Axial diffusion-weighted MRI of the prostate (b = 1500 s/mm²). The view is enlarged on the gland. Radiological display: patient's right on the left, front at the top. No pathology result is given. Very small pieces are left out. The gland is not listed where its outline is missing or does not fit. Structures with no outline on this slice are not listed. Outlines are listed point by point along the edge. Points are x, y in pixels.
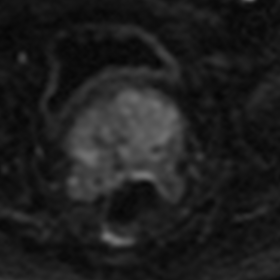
- Position of the prostate gland: outline 113,76 145,76 172,83 180,91 190,126 184,158 187,200 183,204 167,204 143,183 125,183 101,204 61,204 57,198 57,113 81,89.
- No lesion is outlined on this slice.